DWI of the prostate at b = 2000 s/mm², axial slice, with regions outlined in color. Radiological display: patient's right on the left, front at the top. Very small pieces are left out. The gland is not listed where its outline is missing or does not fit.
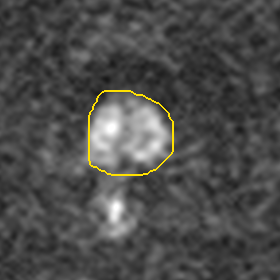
The yellow line outlines the prostate.